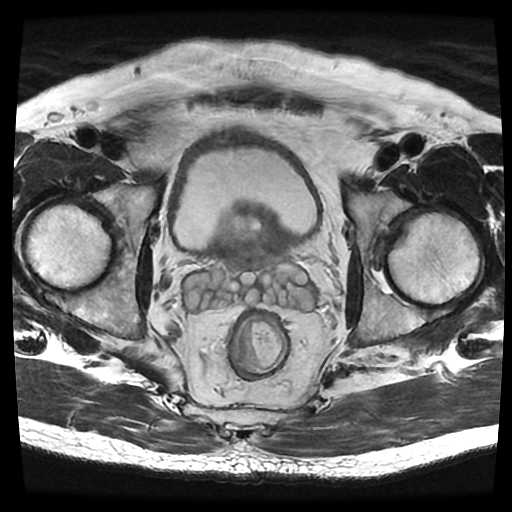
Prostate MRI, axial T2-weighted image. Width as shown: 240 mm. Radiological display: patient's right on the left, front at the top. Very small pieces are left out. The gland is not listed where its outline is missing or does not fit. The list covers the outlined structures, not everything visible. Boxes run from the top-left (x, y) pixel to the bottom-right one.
Findings: This slice is at the base. The prostate is at box (207, 199) to (304, 270). This slice has no outlined lesion. The gland measures 45 mm transverse by 33 mm anteroposterior on this slice.